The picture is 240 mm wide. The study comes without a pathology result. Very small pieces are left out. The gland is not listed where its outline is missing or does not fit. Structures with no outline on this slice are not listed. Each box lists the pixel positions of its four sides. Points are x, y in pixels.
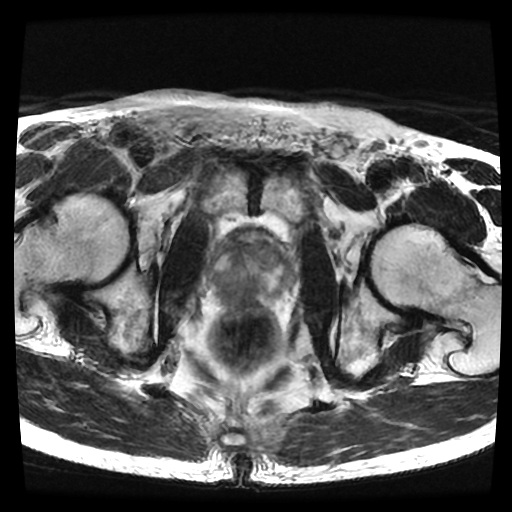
T2-weighted prostate MRI, transverse slice. Prostate: box left=204, top=225, right=296, bottom=311. Periprostatic fat: (271, 219). It is outlined anterior to and on both sides of the prostate. Anterior midline fat thickness: 7 mm. The lesion (gland on both sides of the midline, in 2 parts on this slice): box left=210, top=276, right=268, bottom=308; box left=257, top=239, right=282, bottom=271. It occupies about 35% of the gland on this slice. It is mildly hypointense to the adjacent prostate tissue.